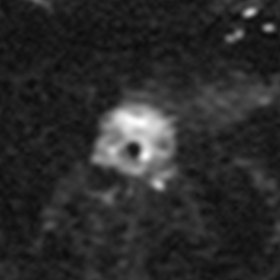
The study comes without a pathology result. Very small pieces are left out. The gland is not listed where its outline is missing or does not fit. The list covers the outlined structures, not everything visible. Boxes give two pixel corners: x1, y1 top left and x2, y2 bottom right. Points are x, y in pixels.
DWI of the prostate at b = 1500 s/mm², axial slice. Position of the prostate: box x1=88 y1=101 x2=183 y2=187. The lesion is in the anterior gland on both sides of the midline, at (129, 125). Relative to the tissue around it, it is hyperintense.